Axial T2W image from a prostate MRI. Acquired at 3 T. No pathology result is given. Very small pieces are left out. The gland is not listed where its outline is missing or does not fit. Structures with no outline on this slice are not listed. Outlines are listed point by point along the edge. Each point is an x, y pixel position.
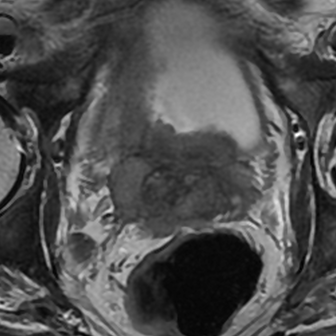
- The lesion lies in the prostate region, across the midline: outline 156,123 228,141 256,169 251,207 177,233 122,215 103,191 104,173 135,157 144,132.